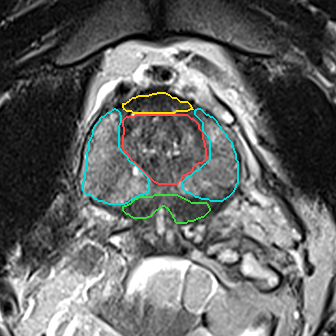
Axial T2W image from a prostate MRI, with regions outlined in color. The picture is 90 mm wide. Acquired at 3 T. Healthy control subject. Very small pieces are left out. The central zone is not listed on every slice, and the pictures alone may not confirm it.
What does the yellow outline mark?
The anterior fibromuscular stroma.
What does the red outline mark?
The transition zone.
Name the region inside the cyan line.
The peripheral zone (PZ).
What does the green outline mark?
The central zone (CZ).
The transition zone makes up about 35% of the gland's cross-section. The peripheral zone is hyperintense to the transition zone.